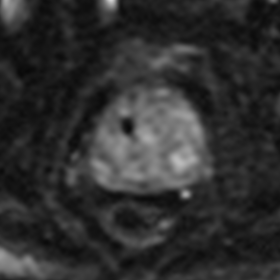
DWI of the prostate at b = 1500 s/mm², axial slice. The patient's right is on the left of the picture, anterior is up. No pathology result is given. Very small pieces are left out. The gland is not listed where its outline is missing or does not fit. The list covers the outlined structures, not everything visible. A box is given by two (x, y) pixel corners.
Position of the prostate: box (84, 80)-(218, 197). No lesion is outlined on this slice.